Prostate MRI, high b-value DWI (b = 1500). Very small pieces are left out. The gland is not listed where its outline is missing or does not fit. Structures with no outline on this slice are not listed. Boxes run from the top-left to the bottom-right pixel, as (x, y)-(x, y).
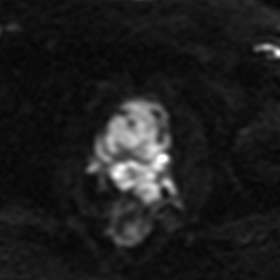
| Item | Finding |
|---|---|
| Prostate | box (85, 86)-(194, 218) |
| Lesion | prostate region, across the midline; box (103, 148)-(181, 210); about 30% of the gland's cross-section; hyperintense to the adjacent tissue |